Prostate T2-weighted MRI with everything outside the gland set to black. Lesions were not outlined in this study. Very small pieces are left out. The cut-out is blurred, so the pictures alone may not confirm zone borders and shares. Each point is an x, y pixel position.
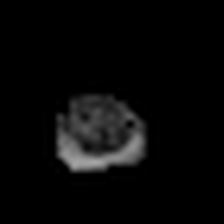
Picture 1. The peripheral zone (PZ) is at (74, 157).
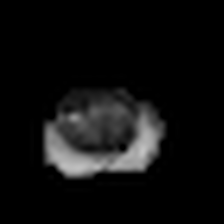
Picture 2. The peripheral zone (PZ) is at (58, 152).
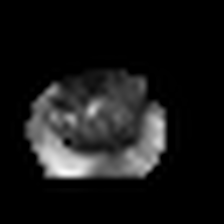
Picture 3. Peripheral zone (PZ): (58, 160).
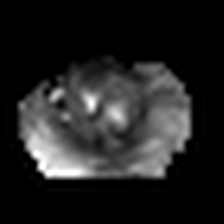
Picture 4. The peripheral zone (PZ) is at (169, 128).
{"gland": "largest cross-section on picture 4", "central gland": "about 50% of the outlined gland"}